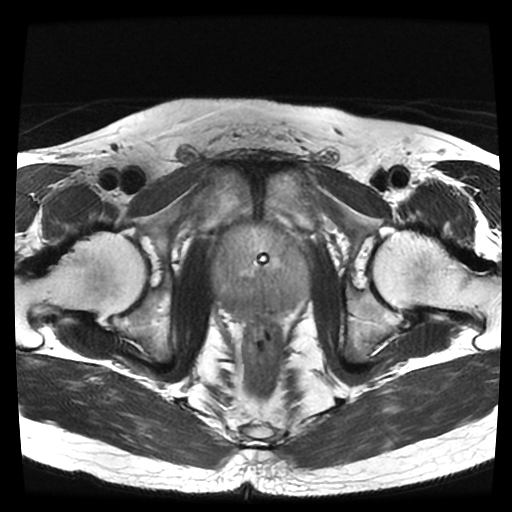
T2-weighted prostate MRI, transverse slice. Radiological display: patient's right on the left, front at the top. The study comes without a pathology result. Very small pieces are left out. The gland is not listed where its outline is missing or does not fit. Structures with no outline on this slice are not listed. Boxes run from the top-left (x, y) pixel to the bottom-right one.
Prostate: box (208, 219) to (316, 324). The lesion (left side of the gland, crossing the midline): box (217, 234) to (313, 319). It takes up about 50% of the gland's cross-section. Relative to the tissue around it, it is mildly hypointense.